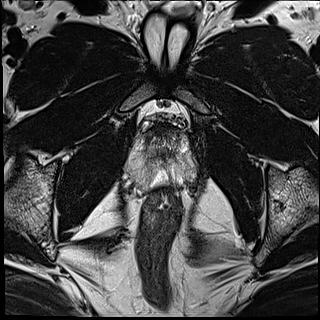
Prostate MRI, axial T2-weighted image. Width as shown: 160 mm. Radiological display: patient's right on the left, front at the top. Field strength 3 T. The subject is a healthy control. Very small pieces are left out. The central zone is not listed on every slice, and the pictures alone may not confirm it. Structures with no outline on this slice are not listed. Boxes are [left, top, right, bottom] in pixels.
The peripheral zone is at box [126, 131, 198, 190]. Transition zone (TZ): box [146, 133, 182, 160]. The anterior fibromuscular stroma is at box [149, 126, 178, 133]. On this slice the prostate is 36 mm wide and 32 mm front to back. The transition zone makes up about 25% of the gland's cross-section. The peripheral zone is hyperintense to the transition zone.